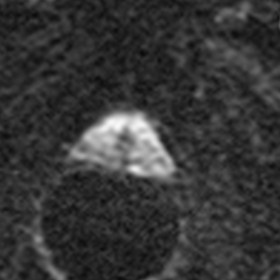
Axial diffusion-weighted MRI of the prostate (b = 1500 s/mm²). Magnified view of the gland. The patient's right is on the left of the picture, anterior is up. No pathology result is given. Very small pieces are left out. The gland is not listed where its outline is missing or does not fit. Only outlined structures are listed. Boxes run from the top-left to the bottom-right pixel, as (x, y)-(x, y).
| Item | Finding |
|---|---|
| Prostate | box (58, 99)-(195, 197) |
| Lesion | left side of the gland; box (126, 114)-(180, 185); about 30% of the gland's cross-section; hyperintense to the adjacent tissue |